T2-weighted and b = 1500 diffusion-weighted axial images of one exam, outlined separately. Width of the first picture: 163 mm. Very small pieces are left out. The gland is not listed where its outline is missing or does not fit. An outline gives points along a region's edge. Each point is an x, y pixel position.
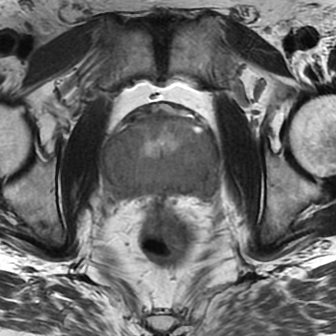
T2: lesion at outline 141,119 162,125 160,137 139,150 158,161 178,148 167,130 169,121 200,128 214,163 214,186 206,193 132,194 120,189 107,167 107,146 123,127.
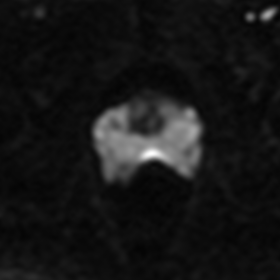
DWI: lesion at outline 165,102 189,102 205,113 209,128 205,172 197,179 183,179 147,167 124,182 105,182 94,161 94,126 101,112 108,106 128,106 137,127 155,128.
The lesion outlined on T2 is in the gland on both sides of the midline and measures 55 x 36 mm. The lesion outlined on DWI is in the gland on both sides of the midline.